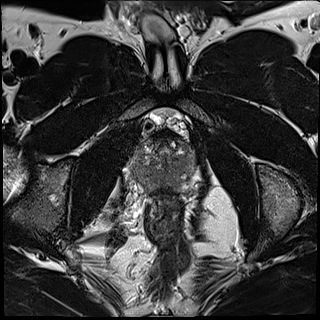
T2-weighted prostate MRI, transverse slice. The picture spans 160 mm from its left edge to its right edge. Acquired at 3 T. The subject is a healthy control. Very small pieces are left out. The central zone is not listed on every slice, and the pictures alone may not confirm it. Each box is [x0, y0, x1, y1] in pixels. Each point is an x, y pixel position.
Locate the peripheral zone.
Box [133, 141, 194, 190].
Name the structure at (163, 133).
The anterior fibromuscular stroma (AFMS).